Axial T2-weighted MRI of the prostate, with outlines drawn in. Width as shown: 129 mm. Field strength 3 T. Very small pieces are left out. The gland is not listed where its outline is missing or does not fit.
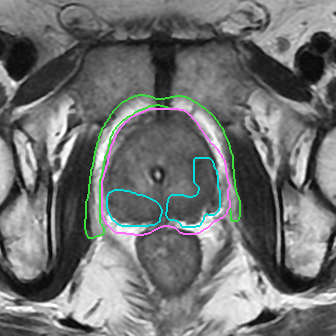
The green line outlines the periprostatic fat. Outlined in magenta: the prostate. The cyan line outlines a lesion in the posterior gland on both sides of the midline, in 2 parts on this slice.
The slice passes through the prostate at the mid-gland. Relative to the tissue around it, the lesion is mildly hypointense.